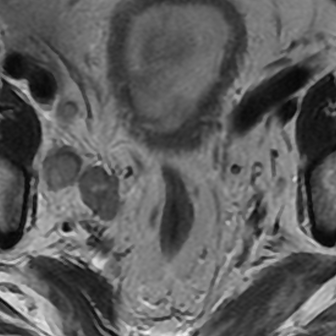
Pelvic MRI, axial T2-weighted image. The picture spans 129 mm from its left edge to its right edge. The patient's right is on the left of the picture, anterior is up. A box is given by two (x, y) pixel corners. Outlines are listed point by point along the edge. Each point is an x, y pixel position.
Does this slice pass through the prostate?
The prostate is not on this slice. The slice lies above the base of the gland.